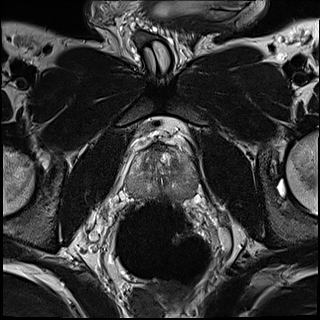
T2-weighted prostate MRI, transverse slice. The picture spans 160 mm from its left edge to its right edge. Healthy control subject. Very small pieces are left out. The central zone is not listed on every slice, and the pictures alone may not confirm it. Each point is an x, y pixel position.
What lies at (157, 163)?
The transition zone.
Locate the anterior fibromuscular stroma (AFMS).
(159, 146).
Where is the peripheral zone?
(140, 185); (183, 186).